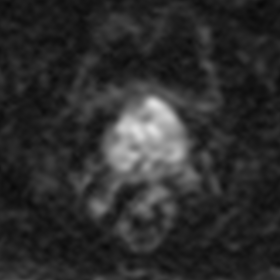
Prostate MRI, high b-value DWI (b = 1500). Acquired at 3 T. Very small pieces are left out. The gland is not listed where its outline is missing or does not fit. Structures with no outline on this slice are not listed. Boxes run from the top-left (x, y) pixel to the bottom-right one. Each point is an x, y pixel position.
Findings: Prostate: box (96, 84) to (205, 183). The lesion (left anterior gland, crossing the midline): (160, 112). Relative to the tissue around it, it is hyperintense.